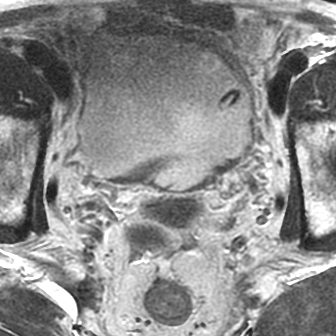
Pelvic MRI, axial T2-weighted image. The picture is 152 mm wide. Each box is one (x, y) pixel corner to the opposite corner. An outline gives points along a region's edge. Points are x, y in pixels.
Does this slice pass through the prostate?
This slice does not pass through the prostate. The slice lies above the base of the gland.